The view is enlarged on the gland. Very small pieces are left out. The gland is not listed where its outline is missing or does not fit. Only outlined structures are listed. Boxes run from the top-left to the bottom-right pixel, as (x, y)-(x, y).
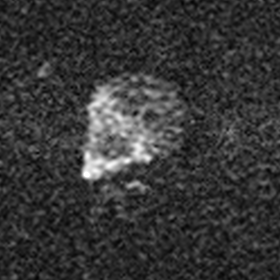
- DWI of the prostate at b = 1500 s/mm², axial slice.
- Prostate gland: box (78, 66)-(191, 188).
- The lesion (right side of the gland, crossing the midline): box (81, 85)-(161, 183). It occupies about 45% of the gland on this slice. Relative to the tissue around it, it is markedly hyperintense.